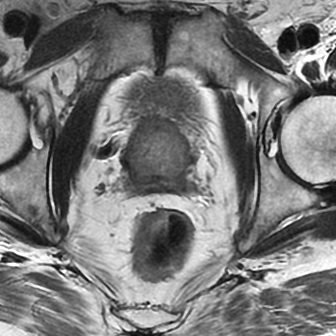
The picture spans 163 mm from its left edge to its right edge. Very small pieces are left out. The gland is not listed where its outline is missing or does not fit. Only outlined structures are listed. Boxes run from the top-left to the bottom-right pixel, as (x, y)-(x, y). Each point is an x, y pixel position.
- Prostate MRI, axial T2-weighted image.
- The prostate gland is at box (122, 114)-(193, 195).
- The periprostatic adipose tissue is at (97, 191). It lies anterior to and on both sides of the gland. Anterior midline fat thickness: 22 mm.
- This slice has no outlined lesion.
- On this slice the prostate is 35 mm wide and 39 mm front to back.